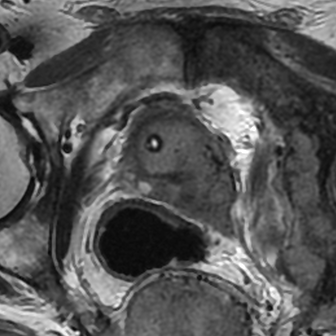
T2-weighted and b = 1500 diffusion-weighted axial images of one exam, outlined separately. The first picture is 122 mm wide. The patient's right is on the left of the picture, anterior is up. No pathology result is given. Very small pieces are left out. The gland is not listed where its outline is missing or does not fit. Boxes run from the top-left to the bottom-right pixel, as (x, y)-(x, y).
T2: lesion at box (149, 134)-(234, 240).
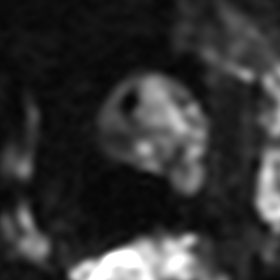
DWI: lesion at box (133, 79)-(201, 179).
The lesion outlined on T2 is in the left side of the gland, crossing the midline and measures 39 x 30 mm. The lesion outlined on DWI is in the left side of the gland, crossing the midline. It is mildly hypointense on T2 and markedly hyperintense on DWI.